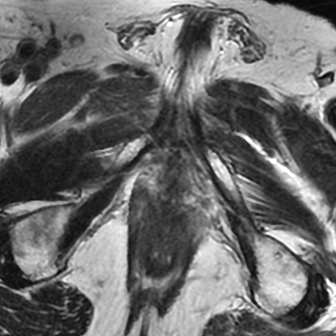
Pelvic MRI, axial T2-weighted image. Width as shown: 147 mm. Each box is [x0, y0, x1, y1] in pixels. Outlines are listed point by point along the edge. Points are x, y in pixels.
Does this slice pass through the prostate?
This slice does not pass through the prostate. The slice is inferior to the prostate apex.